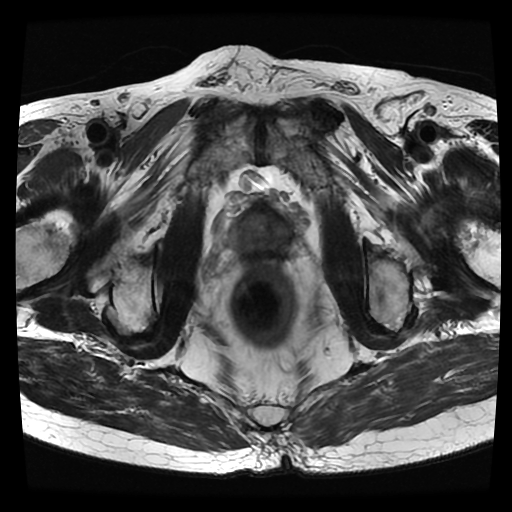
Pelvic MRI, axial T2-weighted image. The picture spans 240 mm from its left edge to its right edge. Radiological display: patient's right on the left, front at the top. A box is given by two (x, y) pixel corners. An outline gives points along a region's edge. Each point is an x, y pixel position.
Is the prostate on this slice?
Yes.
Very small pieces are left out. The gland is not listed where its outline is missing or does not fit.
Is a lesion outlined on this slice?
Yes, one.
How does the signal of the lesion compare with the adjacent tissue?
Mildly hypointense.
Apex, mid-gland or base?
Mid-gland.
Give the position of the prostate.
Outline (254, 203) (267, 204) (294, 226) (296, 247) (288, 260) (250, 263) (237, 254) (233, 220).
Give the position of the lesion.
Outline (284, 236) (288, 238) (288, 247) (281, 255) (258, 258) (240, 254) (252, 242) (275, 240).
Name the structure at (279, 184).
The periprostatic fat.
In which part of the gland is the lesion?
In the posterior gland on both sides of the midline.